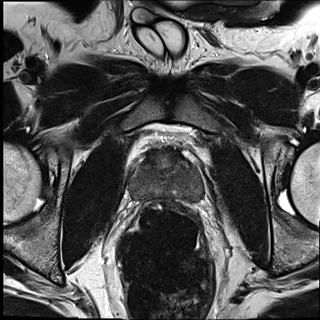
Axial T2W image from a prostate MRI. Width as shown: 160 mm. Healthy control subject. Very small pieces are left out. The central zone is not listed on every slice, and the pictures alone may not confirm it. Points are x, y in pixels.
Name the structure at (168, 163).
The transition zone (TZ).
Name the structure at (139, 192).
The peripheral zone (PZ).
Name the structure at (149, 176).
The central zone (CZ).